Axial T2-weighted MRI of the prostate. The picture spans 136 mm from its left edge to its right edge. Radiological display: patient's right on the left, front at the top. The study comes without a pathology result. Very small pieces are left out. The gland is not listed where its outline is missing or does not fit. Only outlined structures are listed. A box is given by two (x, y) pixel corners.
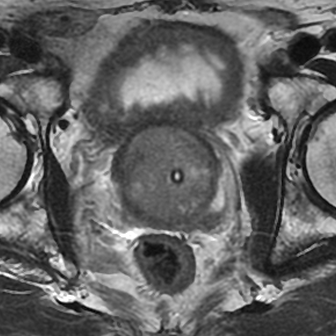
- This slice is at the base.
- Prostate gland: box (111, 122)-(227, 233).
- Central gland: box (117, 126)-(216, 224).
- The lesion lies in the right central gland: box (122, 129)-(183, 220). Size on this slice: 38 x 23 mm. It occupies about 35% of the gland on this slice.
- On this slice the prostate is 47 mm wide and 45 mm front to back.